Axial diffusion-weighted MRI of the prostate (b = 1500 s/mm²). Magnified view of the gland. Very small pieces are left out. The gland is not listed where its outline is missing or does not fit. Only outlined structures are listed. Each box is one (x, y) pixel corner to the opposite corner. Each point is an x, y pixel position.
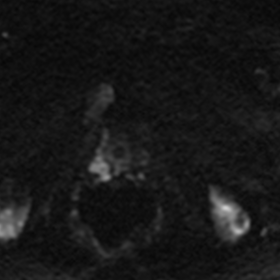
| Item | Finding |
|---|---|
| Prostate | box (73, 116) to (163, 193) |
| Lesion | right posterior gland; (98, 167); markedly hyperintense to the adjacent tissue |